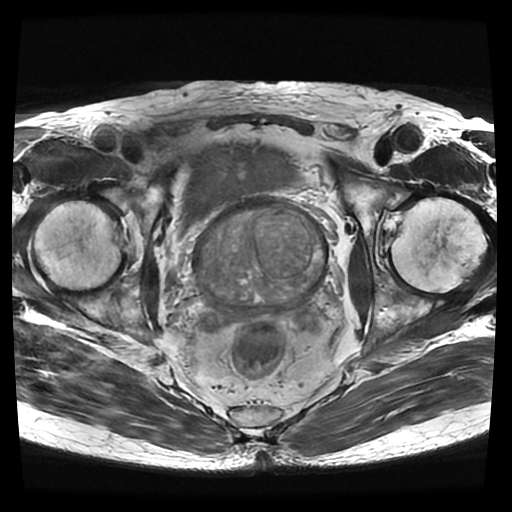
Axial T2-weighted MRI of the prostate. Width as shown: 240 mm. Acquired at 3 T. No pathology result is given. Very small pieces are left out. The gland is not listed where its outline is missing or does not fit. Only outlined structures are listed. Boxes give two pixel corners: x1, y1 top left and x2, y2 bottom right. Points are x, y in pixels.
The prostate is at box x1=202 y1=206 x2=326 y2=307. Position of the central gland: (256, 257). No lesion is outlined on this slice.